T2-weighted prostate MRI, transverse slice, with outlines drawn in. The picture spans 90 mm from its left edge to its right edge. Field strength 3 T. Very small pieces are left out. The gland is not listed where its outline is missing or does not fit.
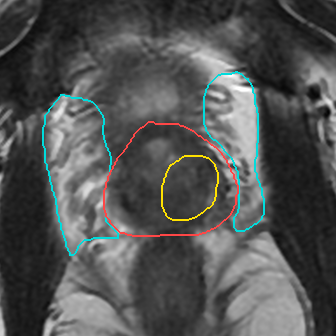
{"cyan": "periprostatic adipose tissue", "red": "prostate gland", "yellow": "a lesion in the left side of the gland"}